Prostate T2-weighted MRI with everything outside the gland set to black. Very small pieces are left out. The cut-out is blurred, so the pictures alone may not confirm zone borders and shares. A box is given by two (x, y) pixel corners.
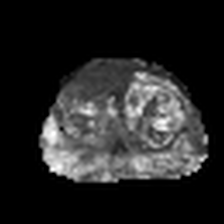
Picture 1. Position of the central gland: box (54, 58)-(194, 151).
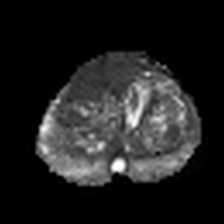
Picture 2. Position of the central gland: box (60, 52)-(187, 155).
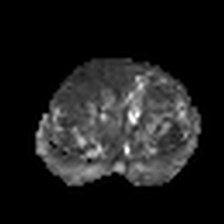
Picture 3. The central gland is at box (46, 58)-(194, 162).
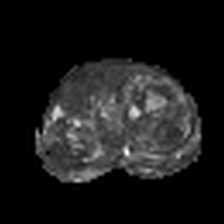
Picture 4. Central gland: box (43, 58)-(194, 169).
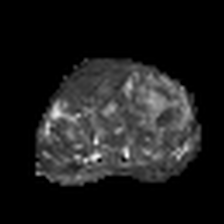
Picture 5. Position of the central gland: box (36, 58)-(198, 172).
- About 70% of the outlined gland is central gland.